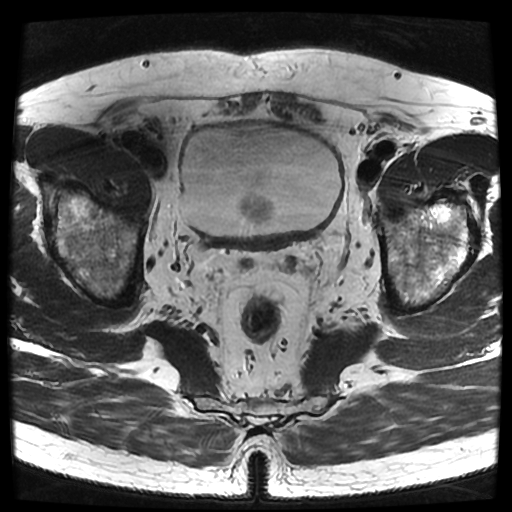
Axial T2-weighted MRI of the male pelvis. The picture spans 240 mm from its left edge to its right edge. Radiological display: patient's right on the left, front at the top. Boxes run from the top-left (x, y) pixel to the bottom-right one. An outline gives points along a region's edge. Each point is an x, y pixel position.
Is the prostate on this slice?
No. The slice is superior to the prostate base.